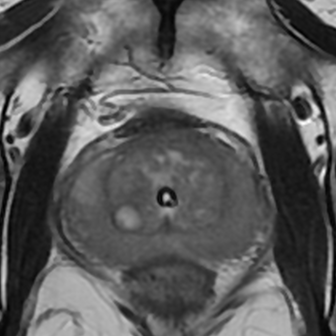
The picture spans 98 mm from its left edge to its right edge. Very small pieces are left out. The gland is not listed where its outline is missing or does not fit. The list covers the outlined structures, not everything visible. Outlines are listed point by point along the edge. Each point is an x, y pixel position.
- Axial T2-weighted MRI of the prostate.
- This slice is at the mid-gland.
- Prostate: outline 163,124 216,135 250,168 258,185 251,241 224,262 100,268 64,237 65,180 108,132.
- Position of the central gland: outline 149,132 191,135 219,163 226,189 210,230 161,236 116,228 105,207 103,149.
- The periprostatic adipose tissue is at outline 184,59 210,59 229,75 250,107 264,168 217,123 161,110 95,139 66,172 79,106 101,69 111,61. It lies anterior to the gland. In the midline the fat in front of the gland is 14 mm thick.
- No lesion is outlined on this slice.
- On this slice the prostate is 57 mm wide and 42 mm front to back.
- The central gland makes up about 45% of the gland's cross-section.